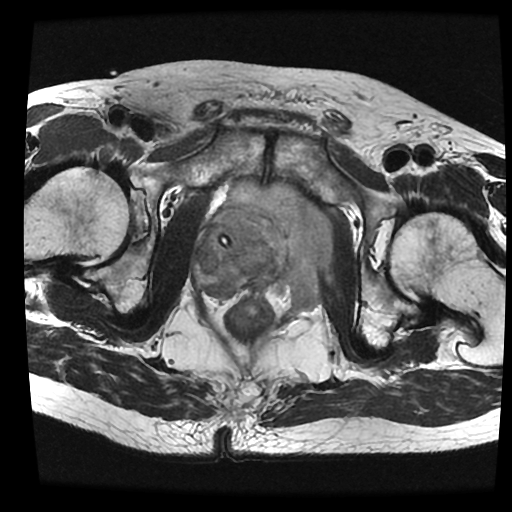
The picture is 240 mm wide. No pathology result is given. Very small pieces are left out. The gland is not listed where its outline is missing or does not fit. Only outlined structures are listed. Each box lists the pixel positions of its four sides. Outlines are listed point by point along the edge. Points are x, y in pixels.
Prostate MRI, axial T2-weighted image. This slice is at the mid-gland. Prostate: box left=190, top=173, right=341, bottom=326. Periprostatic adipose tissue: (214, 199). It lies to the right of the gland. Lesion 1 (left side of the gland, crossing the midline, in 3 parts on this slice): box left=205, top=279, right=235, bottom=299; outline (248, 176) (264, 183) (291, 182) (325, 214) (335, 233) (334, 266) (320, 306) (291, 321) (283, 320) (289, 291) (274, 228) (260, 212) (231, 205) (227, 199) (230, 186); box left=234, top=242, right=279, bottom=289. It takes up about 55% of the gland's cross-section. Lesion 2 is in the right posterior gland, at (205, 255). It measures 14 x 9 mm. It is mildly hypointense to the adjacent prostate tissue.